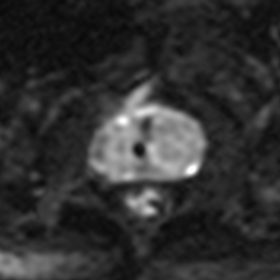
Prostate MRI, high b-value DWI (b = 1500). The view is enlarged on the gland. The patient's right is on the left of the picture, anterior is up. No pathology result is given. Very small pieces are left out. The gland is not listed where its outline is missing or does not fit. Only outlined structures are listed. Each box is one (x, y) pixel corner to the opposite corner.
Findings: The prostate is at box (87, 102) to (215, 185). This slice has no outlined lesion.